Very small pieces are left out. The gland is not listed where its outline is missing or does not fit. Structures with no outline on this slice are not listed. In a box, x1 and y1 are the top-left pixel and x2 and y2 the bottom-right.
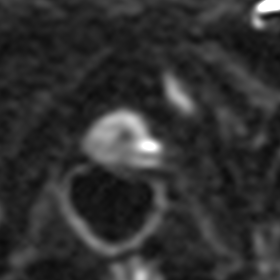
Findings: DWI of the prostate at b = 1500 s/mm², axial slice. Position of the prostate gland: box x1=68 y1=96 x2=192 y2=204. The lesion lies in the left side of the gland, crossing the midline: box x1=120 y1=124 x2=172 y2=184. It occupies about 25% of the gland on this slice. It is markedly hyperintense to the adjacent prostate tissue.